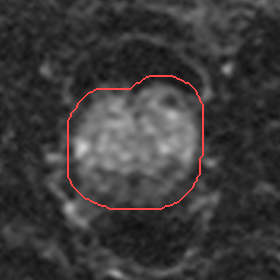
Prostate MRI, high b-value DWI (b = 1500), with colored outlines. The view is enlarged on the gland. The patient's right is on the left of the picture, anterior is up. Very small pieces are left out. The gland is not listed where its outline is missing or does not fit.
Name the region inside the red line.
The prostate gland.